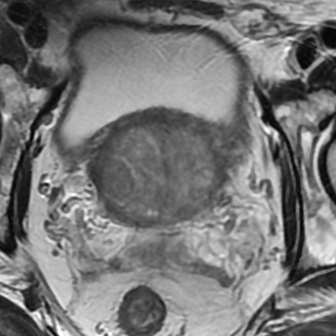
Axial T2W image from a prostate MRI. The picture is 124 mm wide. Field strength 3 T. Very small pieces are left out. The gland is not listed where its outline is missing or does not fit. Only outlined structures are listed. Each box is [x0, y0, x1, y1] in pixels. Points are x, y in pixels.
This slice is at the base. Position of the prostate gland: box [92, 113, 232, 229]. The lesion is in the right side of the gland, at (116, 177). Size on this slice: 18 x 14 mm. It is mildly hypointense to the adjacent prostate tissue. On this slice the prostate is 52 mm wide and 43 mm front to back.